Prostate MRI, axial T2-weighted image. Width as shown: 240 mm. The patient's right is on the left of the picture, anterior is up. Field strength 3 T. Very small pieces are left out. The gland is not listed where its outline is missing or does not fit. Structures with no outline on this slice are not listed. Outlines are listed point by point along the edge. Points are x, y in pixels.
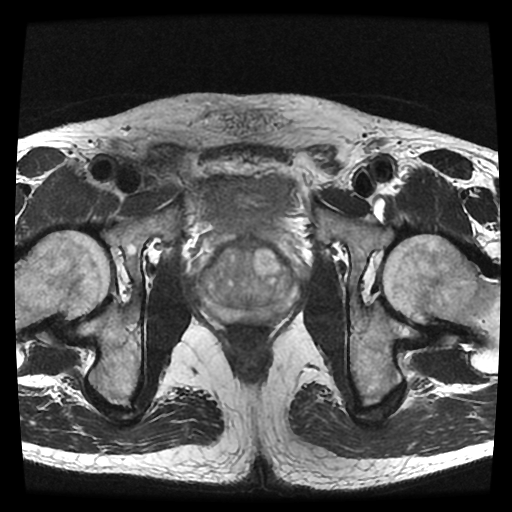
- Level: mid-gland.
- Prostate: outline 237,228 256,228 276,237 302,266 301,298 275,321 233,324 207,310 197,299 194,275 199,258 223,232.
- The central gland is at outline 240,234 264,238 291,260 293,285 279,304 244,310 204,297 200,277 211,250.
- No lesion is outlined on this slice.
- On this slice the prostate is 50 mm wide and 45 mm front to back.
- About 65% of the gland's area here is central gland.